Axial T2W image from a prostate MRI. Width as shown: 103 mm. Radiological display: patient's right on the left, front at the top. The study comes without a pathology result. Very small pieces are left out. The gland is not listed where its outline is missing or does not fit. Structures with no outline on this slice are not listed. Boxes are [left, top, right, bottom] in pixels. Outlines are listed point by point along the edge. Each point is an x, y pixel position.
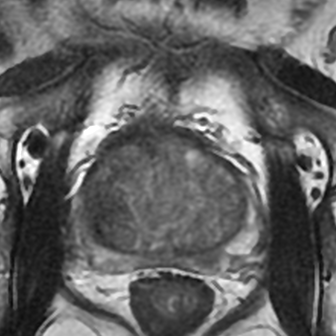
- The slice passes through the prostate at the mid-gland.
- Position of the prostate gland: box [74, 112, 264, 275].
- Central gland: box [85, 131, 243, 258].
- Periprostatic adipose tissue: outline 124,62 150,65 175,83 199,71 235,74 266,123 270,200 224,149 187,123 153,112 130,117 106,135 69,188 60,188 66,143 82,101 108,71. It lies anterior to and on both sides of the gland. Anterior midline fat thickness: 13 mm. Its area is about 0.5 times that of the gland on this slice.
- The lesion is in the right posterior central gland, at box [89, 182, 132, 234]. It measures 17 x 13 mm. Relative to the tissue around it, it is hypointense.
- The gland measures 59 mm transverse by 50 mm anteroposterior on this slice.